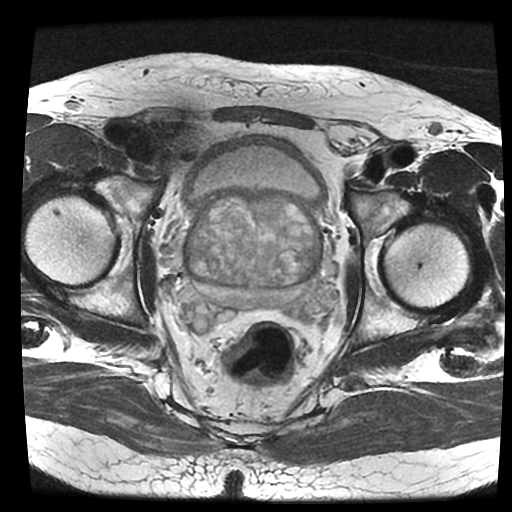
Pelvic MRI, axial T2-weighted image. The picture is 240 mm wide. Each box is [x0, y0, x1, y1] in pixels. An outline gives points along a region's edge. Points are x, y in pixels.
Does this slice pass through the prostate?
Yes.
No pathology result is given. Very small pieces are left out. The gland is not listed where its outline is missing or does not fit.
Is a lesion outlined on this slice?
No.
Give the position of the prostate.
Outline 259,187 289,191 314,210 328,235 319,281 304,298 273,310 211,309 194,296 176,265 183,221 217,192 230,188 252,192.
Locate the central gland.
Outline 263,190 287,193 312,213 324,241 318,271 302,284 275,291 242,291 191,280 183,256 195,212 225,192 245,193 253,200.